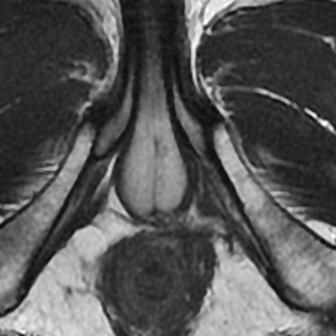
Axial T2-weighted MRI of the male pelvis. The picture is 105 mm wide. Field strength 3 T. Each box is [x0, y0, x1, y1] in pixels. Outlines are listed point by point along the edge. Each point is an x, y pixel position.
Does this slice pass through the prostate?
No. The slice is inferior to the prostate apex.